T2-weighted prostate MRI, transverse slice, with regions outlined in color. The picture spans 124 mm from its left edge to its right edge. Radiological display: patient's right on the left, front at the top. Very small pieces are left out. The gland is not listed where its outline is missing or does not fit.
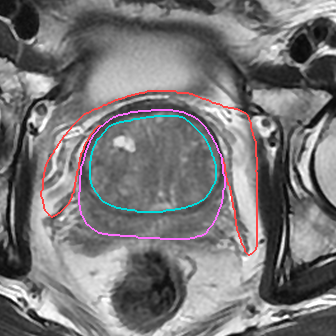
Cyan: the central gland. The red line outlines the periprostatic fat. Magenta: the prostate.
Level: mid-gland. On this slice the prostate is 53 mm wide and 47 mm front to back. About 65% of the gland's area here is central gland.